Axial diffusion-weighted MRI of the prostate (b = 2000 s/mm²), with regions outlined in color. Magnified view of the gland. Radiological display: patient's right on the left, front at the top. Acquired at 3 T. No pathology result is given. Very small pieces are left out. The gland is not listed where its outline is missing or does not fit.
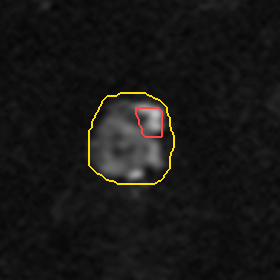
{"yellow": "prostate", "red": "a lesion in the left anterior gland"}